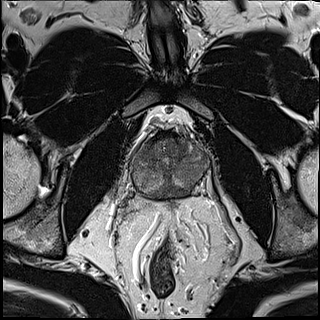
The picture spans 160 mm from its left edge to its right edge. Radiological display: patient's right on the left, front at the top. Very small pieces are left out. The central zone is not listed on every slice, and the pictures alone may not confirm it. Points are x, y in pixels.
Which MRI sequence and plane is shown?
Prostate MRI, axial T2-weighted image.
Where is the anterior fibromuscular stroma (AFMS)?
(158, 137).
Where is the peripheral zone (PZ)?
(146, 178); (196, 162).
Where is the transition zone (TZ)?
(167, 156).